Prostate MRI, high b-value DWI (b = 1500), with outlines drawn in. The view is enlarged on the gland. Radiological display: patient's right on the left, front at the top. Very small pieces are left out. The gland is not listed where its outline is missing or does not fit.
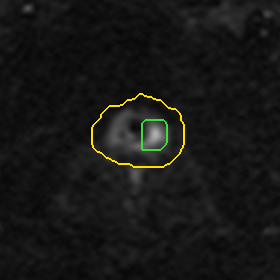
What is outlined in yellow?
The prostate gland.
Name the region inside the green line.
A lesion in the left side of the gland.